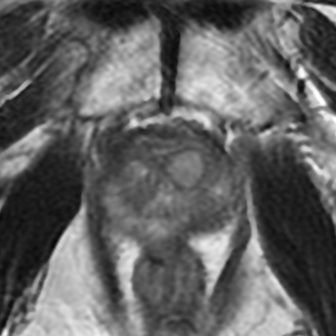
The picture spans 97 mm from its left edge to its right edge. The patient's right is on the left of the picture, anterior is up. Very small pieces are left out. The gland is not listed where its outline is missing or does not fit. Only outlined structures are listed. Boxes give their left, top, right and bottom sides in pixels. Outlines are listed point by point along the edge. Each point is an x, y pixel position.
- Axial T2W image from a prostate MRI.
- The prostate gland is at box left=86, top=119, right=244, bottom=249.
- Position of the central gland: box left=111, top=134, right=219, bottom=218.
- Position of the periprostatic fat: outline (147, 98) (156, 98) (162, 106) (181, 98) (198, 98) (218, 112) (223, 131) (215, 132) (190, 119) (176, 118) (151, 119) (130, 127) (116, 127) (117, 113). It is outlined anterior to the prostate.
- Lesion 1 (left anterior central gland): box left=158, top=148, right=206, bottom=189. It measures 14 x 12 mm.
- Lesion 2 (left posterior peripheral zone): box left=184, top=197, right=234, bottom=234. Size on this slice: 17 x 9 mm. It is mildly hypointense to the adjacent prostate tissue.
- The gland measures 45 mm transverse by 38 mm anteroposterior on this slice.